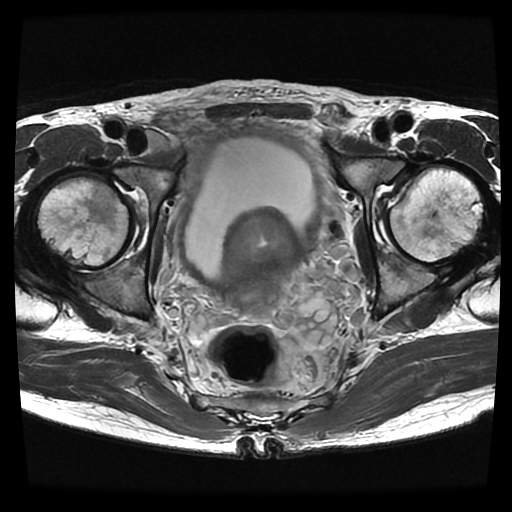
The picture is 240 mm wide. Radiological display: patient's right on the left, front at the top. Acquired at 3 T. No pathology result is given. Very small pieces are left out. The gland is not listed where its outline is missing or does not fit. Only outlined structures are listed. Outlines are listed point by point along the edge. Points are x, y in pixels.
Findings: Prostate MRI, axial T2-weighted image. This slice is at the base. Position of the prostate: outline 261,208 272,208 290,223 298,241 296,260 271,277 234,273 221,253 226,232. Position of the central gland: outline 261,208 272,208 290,223 298,241 296,260 271,277 234,273 221,253 226,232. This slice has no outlined lesion. On this slice the prostate is 36 mm wide and 33 mm front to back.